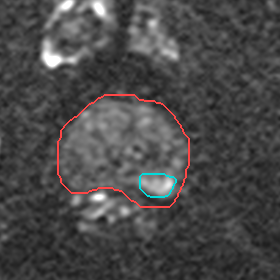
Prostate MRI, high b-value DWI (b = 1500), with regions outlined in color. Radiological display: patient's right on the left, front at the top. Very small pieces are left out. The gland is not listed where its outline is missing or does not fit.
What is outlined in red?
The prostate.
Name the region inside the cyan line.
A lesion in the left posterior gland.
Relative to the tissue around it, the lesion is hyperintense.